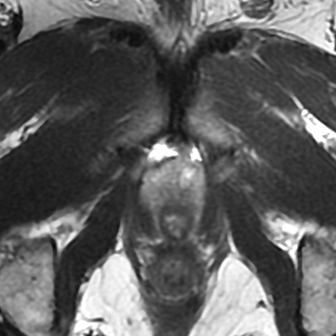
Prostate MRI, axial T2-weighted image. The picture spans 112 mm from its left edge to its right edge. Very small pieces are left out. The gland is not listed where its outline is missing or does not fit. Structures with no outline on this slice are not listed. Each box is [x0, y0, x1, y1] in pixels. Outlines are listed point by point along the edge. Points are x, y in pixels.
Level: apex. The prostate is at box [139, 161, 208, 250]. The central gland is at box [154, 195, 198, 244]. The periprostatic adipose tissue is at outline 173,130 187,130 194,134 203,144 206,160 173,158 146,168 144,164 149,148 163,134. It lies anterior to the gland. No lesion is outlined on this slice. About 35% of the gland's area here is central gland.